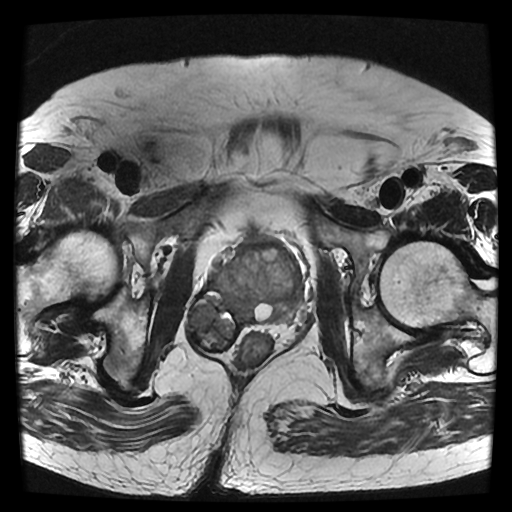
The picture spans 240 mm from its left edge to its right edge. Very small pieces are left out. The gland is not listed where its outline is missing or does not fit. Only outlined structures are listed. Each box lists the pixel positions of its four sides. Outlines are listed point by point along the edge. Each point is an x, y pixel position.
Findings: Prostate MRI, axial T2-weighted image. This slice is at the mid-gland. Prostate: box left=189, top=233, right=302, bottom=349. Periprostatic adipose tissue: outline (237, 192) (274, 192) (293, 196) (306, 216) (315, 255) (318, 302) (312, 318) (299, 332) (289, 333) (289, 326) (305, 303) (300, 265) (286, 246) (256, 233) (246, 236) (214, 268) (206, 286) (184, 310) (201, 242) (219, 203). It lies anterior to and on both sides of the gland, more on the left. In the midline the fat in front of the gland is 21 mm thick. Its area is about 0.9 times that of the gland on this slice. The lesion is in the right side of the gland, at outline (238, 259) (253, 296) (252, 314) (232, 325) (226, 343) (212, 347) (198, 334) (190, 318) (214, 290) (223, 272). It measures 43 x 23 mm. It takes up about 40% of the gland's cross-section.